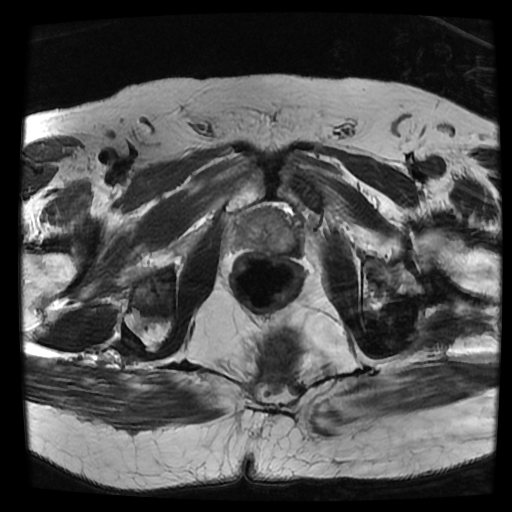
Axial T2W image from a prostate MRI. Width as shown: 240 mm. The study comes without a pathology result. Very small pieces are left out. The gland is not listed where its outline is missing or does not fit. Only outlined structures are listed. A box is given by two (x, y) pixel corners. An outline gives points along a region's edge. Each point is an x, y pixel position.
- The prostate gland is at box (226, 205)-(310, 265).
- Periprostatic adipose tissue: outline (268, 194) (278, 194) (287, 197) (295, 205) (297, 216) (292, 216) (277, 206) (260, 202) (261, 197). It lies anterior to the gland. Anterior midline fat thickness: 5 mm.
- The lesion is in the left side of the gland, at box (262, 223)-(304, 260). It measures 20 x 17 mm. It occupies about 30% of the gland on this slice.
- On this slice the prostate is 39 mm wide and 28 mm front to back.